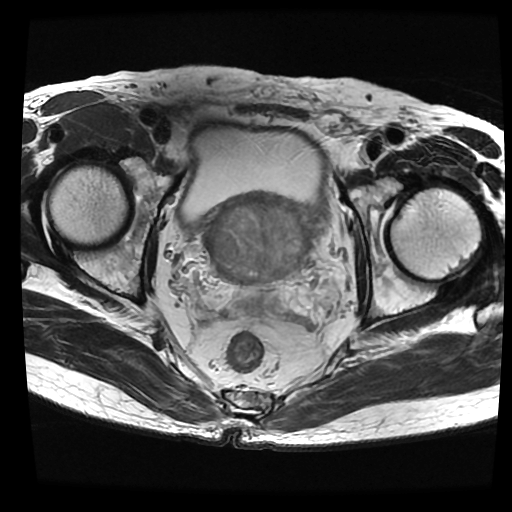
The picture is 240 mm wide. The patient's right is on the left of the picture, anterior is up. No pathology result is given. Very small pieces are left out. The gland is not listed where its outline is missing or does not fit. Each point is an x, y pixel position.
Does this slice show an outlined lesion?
Yes, one.
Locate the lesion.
(225, 246).
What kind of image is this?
Axial T2W image from a prostate MRI.
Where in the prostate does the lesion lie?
In the right side of the gland.
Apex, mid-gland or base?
Base.
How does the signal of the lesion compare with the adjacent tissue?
Mildly hypointense.
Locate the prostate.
(252, 241).